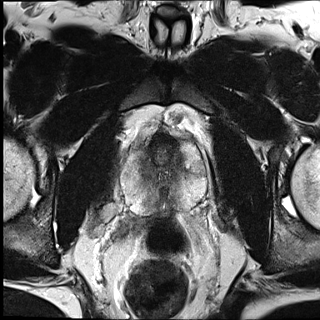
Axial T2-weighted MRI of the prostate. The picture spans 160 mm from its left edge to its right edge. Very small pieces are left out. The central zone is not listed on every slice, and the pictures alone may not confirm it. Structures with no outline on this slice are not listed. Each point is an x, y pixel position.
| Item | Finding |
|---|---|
| Peripheral zone | right (141, 195); left (185, 193) |
| Transition zone | (162, 154) |
| Central zone (CZ) | (163, 176) |
| Gland size | 43 x 37 mm (transverse x anteroposterior) |
| Transition zone share | about 15% of the gland's area |
| Peripheral zone signal | hyperintense to the transition zone |